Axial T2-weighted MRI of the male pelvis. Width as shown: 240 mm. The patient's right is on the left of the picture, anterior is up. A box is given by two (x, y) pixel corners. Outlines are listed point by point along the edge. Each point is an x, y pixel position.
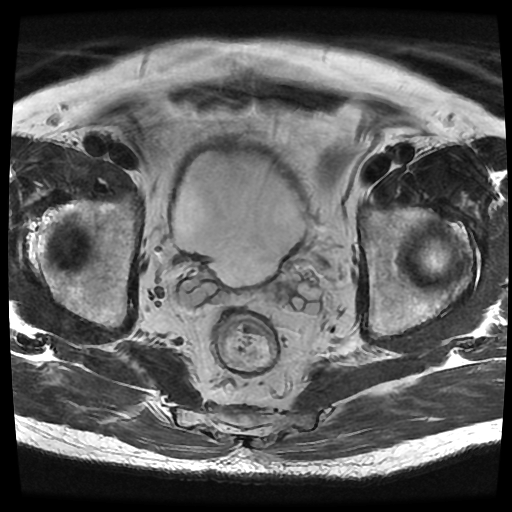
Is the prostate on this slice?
The prostate is not on this slice. The slice lies above the base of the gland.